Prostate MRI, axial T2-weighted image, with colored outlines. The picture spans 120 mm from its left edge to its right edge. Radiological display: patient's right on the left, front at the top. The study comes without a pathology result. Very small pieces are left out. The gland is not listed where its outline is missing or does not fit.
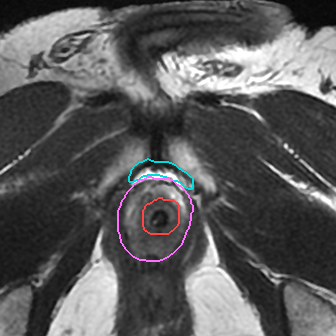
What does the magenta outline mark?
The prostate gland.
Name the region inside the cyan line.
The periprostatic adipose tissue.
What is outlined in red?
The central gland.
The slice passes through the prostate at the apex.